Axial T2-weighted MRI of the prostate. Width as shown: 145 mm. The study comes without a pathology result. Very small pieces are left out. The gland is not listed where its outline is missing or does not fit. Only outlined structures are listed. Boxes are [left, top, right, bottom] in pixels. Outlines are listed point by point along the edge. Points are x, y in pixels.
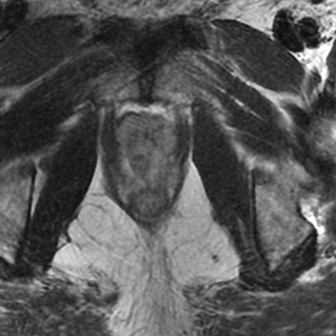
Findings: This slice is at the apex. The prostate gland is at box [108, 108, 184, 193]. Periprostatic adipose tissue: outline 135,96 143,102 165,101 169,105 169,111 154,112 120,108 120,101 122,99. It lies anterior to the gland. Anterior midline fat thickness: 4 mm. The lesion lies in the anterior gland on both sides of the midline, in 2 parts on this slice: box [116, 112, 148, 151]; box [153, 122, 178, 156]. It takes up about 30% of the gland's cross-section.